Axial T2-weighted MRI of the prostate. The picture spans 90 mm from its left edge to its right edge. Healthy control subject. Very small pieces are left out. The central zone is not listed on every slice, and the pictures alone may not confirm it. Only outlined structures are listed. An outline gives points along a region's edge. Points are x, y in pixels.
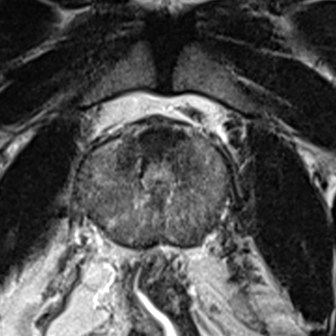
- The peripheral zone lies on both sides: on the right at outline 108,140 124,141 120,174 130,190 145,205 161,210 161,224 142,228 129,241 111,235 92,220 81,194 87,157; on the left at outline 193,135 202,137 221,156 226,168 226,189 213,230 202,243 186,245 167,224 165,206 190,196 202,178 204,153 193,146.
- Transition zone: outline 144,136 184,139 200,153 203,174 189,194 175,203 133,195 119,160 129,139.
- Position of the anterior fibromuscular stroma (AFMS): outline 151,127 175,127 185,131 191,140 173,140 166,135 139,138 139,133.
- The gland measures 39 mm transverse by 31 mm anteroposterior on this slice.